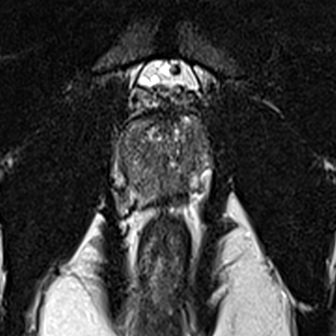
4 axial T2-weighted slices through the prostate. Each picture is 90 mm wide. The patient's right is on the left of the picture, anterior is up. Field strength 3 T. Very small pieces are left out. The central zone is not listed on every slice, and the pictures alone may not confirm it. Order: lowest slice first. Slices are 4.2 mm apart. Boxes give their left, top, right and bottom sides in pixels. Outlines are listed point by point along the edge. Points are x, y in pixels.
Picture 1. Peripheral zone (PZ): outline (140, 116) (148, 116) (150, 122) (141, 137) (139, 150) (157, 168) (168, 168) (180, 158) (186, 148) (182, 121) (193, 118) (197, 122) (207, 140) (207, 157) (201, 175) (189, 187) (171, 196) (143, 196) (136, 187) (124, 159) (128, 128).
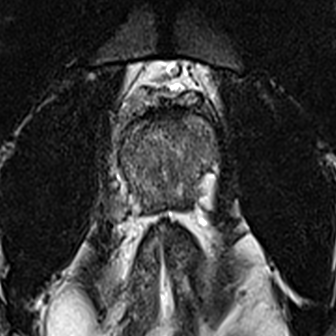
Picture 2. The peripheral zone (PZ) lies on both sides: on the right at outline (143, 122) (152, 122) (154, 127) (136, 153) (136, 163) (147, 176) (158, 182) (152, 196) (136, 193) (121, 161) (121, 139) (129, 129); on the left at box left=184, top=114, right=218, bottom=189.
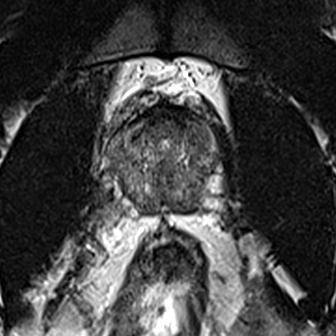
Picture 3. Peripheral zone (PZ): outline (189, 120) (206, 122) (214, 137) (214, 175) (207, 191) (192, 209) (145, 211) (108, 161) (108, 142) (124, 131) (126, 155) (143, 176) (173, 180) (191, 166) (197, 152) (197, 138).
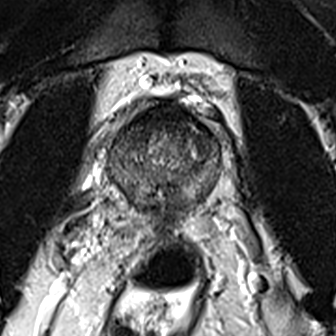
Picture 4. Peripheral zone (PZ): outline (135, 124) (138, 142) (134, 147) (134, 165) (143, 176) (156, 183) (179, 183) (193, 177) (203, 167) (216, 139) (223, 146) (223, 168) (214, 187) (188, 209) (142, 208) (134, 204) (110, 172) (110, 153) (115, 143) (125, 129).
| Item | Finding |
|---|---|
| Gland | 29 x 27 mm (transverse x anteroposterior) at its widest |
| Transition zone | about 35% of the outlined gland |
| Peripheral zone | about 50% of the outlined gland |